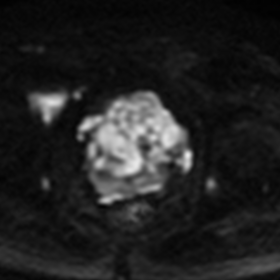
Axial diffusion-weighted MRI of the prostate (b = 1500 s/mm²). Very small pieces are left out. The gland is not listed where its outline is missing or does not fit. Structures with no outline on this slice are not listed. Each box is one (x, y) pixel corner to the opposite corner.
- Position of the prostate: box (72, 85) to (201, 208).
- The lesion (gland on both sides of the midline): box (80, 92) to (189, 175). It takes up about 55% of the gland's cross-section. Relative to the tissue around it, it is markedly hyperintense.